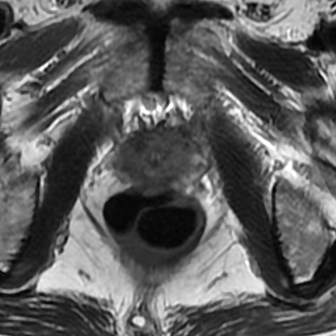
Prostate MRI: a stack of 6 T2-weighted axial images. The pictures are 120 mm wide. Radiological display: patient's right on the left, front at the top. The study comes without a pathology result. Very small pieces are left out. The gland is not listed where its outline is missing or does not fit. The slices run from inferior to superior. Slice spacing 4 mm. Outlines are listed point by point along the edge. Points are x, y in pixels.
Picture 1, apex. Prostate: outline (157, 124) (193, 131) (209, 154) (208, 172) (178, 193) (131, 196) (112, 175) (111, 147) (125, 133). Lesion 1 lies in the anterior gland on both sides of the midline: outline (162, 128) (183, 130) (188, 135) (188, 149) (158, 151) (136, 162) (127, 162) (118, 157) (117, 148) (127, 138).
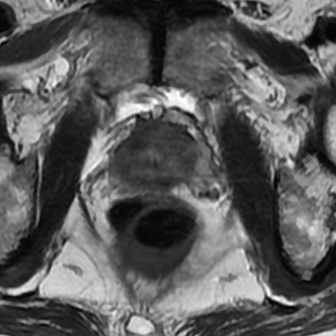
Picture 2, apex. Prostate: outline (148, 117) (175, 117) (196, 131) (193, 180) (148, 188) (115, 173) (114, 150). Lesion 1 lies in the left anterior gland, crossing the midline, in 2 parts on this slice: outline (133, 138) (142, 138) (149, 142) (144, 153) (128, 155) (125, 152) (125, 145); outline (148, 125) (172, 125) (189, 133) (190, 150) (188, 156) (174, 158) (166, 154) (145, 135).
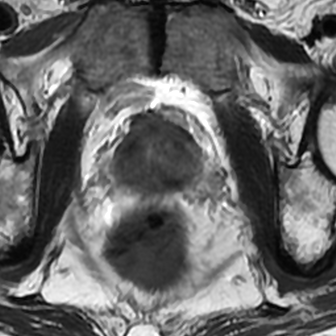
Picture 3, mid-gland. Prostate: outline (146, 112) (175, 117) (201, 139) (206, 178) (192, 192) (150, 197) (109, 175) (112, 146) (127, 131) (124, 123). Lesion 1 is in the right side of the gland, crossing the midline, in 2 parts on this slice, at outline (134, 133) (142, 133) (142, 141) (153, 164) (145, 178) (124, 180) (117, 172) (117, 161) (128, 135); outline (151, 120) (171, 121) (185, 128) (192, 135) (191, 146) (174, 146) (155, 138) (146, 130).
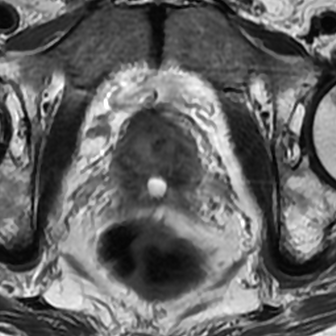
Picture 4, mid-gland. Position of the prostate: outline (166, 105) (195, 131) (208, 185) (193, 204) (141, 209) (116, 195) (108, 174) (110, 150) (133, 115). Lesion 1 lies in the gland on both sides of the midline, in 2 parts on this slice: outline (122, 149) (129, 149) (138, 158) (151, 164) (150, 179) (133, 178) (117, 165) (116, 154); outline (180, 138) (197, 154) (199, 169) (194, 184) (173, 187) (169, 183) (170, 155).
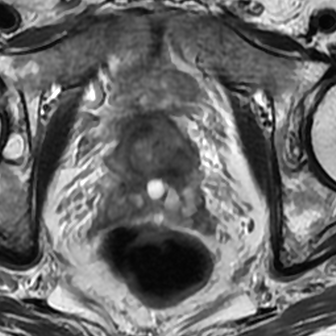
Picture 5. Prostate: outline (146, 109) (171, 112) (205, 149) (204, 181) (170, 205) (117, 197) (104, 181) (104, 154) (125, 121). Lesion 1 is in the left posterior gland, at outline (182, 147) (196, 164) (191, 176) (174, 176) (169, 173) (170, 159).
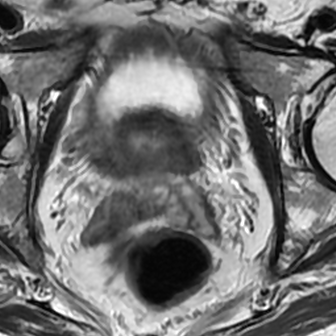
Picture 6. Prostate, in 2 parts: outline (116, 185) (142, 197) (139, 229) (102, 246) (77, 244) (88, 205); outline (143, 115) (167, 116) (205, 146) (210, 162) (203, 180) (175, 185) (156, 177) (125, 175) (116, 168) (111, 149) (117, 130). Lesion 1 lies in the left anterior gland: outline (185, 140) (202, 150) (202, 173) (190, 181) (179, 181) (164, 170) (167, 148). Lesion 2 lies in the right posterior gland: outline (116, 185) (142, 197) (139, 229) (102, 246) (77, 244) (88, 205).
Largest cross-section: about 35 x 37 mm (transverse x anteroposterior). Lesion 1: gland on both sides of the midline, outlined on pictures 1 to 6, about 4.3 mL. Lesion 2 is in the right posterior gland, on picture 6 (27 x 17 mm), about 1.3 mL.